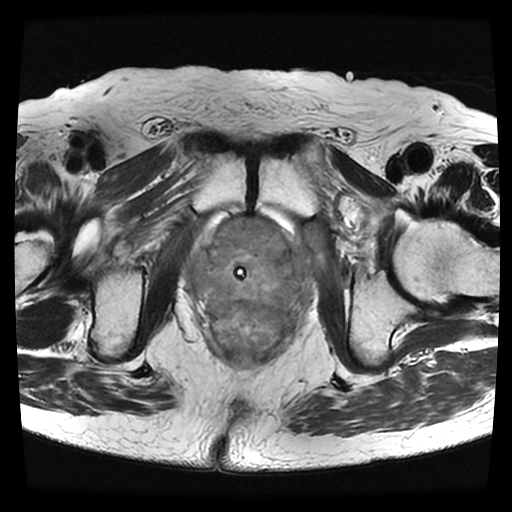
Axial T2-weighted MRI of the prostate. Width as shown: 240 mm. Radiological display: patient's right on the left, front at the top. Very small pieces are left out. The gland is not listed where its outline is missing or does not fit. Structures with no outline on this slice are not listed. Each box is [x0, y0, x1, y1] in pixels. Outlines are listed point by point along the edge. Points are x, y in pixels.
Findings: Level: mid-gland. Position of the prostate gland: box [191, 210, 320, 320]. The periprostatic adipose tissue appears in 2 pieces: (221, 213); (291, 222). It lies anterior to the gland. The lesion (gland on both sides of the midline): outline 247,214 277,224 292,240 313,250 316,267 300,294 266,275 241,250 236,251 224,270 210,263 206,247 219,227 233,217. Size on this slice: 52 x 30 mm. It occupies about 45% of the gland on this slice. It is mildly hypointense to the adjacent prostate tissue.